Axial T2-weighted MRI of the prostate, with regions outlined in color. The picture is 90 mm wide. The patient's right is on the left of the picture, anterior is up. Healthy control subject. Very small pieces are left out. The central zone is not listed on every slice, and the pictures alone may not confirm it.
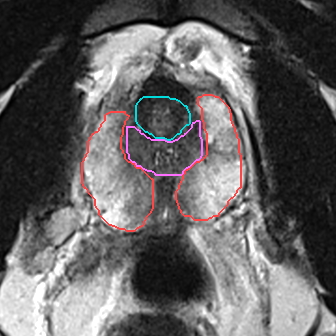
Outlined in magenta: the central zone. Outlined in red: the peripheral zone (PZ). Outlined in cyan: the transition zone.
The gland measures 43 mm transverse by 37 mm anteroposterior on this slice. The peripheral zone has higher T2 signal than the transition zone.